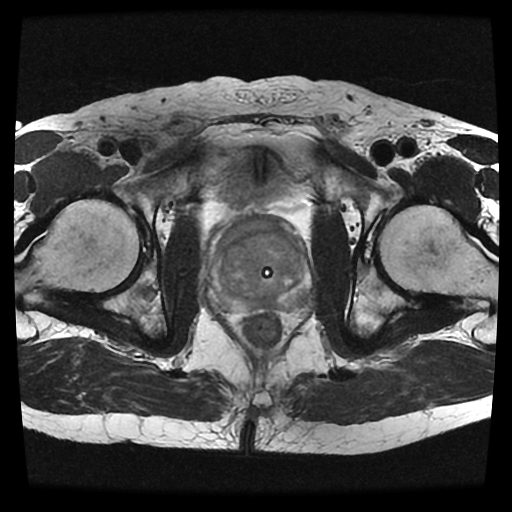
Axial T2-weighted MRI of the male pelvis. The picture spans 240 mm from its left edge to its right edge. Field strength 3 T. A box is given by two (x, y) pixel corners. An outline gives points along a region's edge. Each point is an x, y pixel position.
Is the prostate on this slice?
Yes.
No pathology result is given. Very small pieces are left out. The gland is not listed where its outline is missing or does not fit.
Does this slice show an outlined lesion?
Yes, two separate areas.
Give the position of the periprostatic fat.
Outline (203, 198) (226, 202) (237, 208) (291, 198) (317, 200) (319, 210) (316, 214) (315, 265) (310, 261) (305, 244) (288, 219) (249, 214) (225, 232) (215, 248) (214, 259) (207, 269) (200, 289) (196, 289) (198, 285) (196, 212).
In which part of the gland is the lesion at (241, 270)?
In the right central gland.
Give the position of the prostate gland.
Outline (248, 213) (294, 223) (316, 273) (319, 303) (311, 310) (257, 309) (230, 316) (219, 310) (207, 290) (213, 250) (225, 231).
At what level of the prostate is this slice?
Mid-gland.
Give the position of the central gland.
Outline (249, 218) (272, 218) (300, 238) (303, 277) (286, 296) (253, 299) (218, 285) (225, 258) (219, 244).
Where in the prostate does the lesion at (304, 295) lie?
In the left posterior peripheral zone.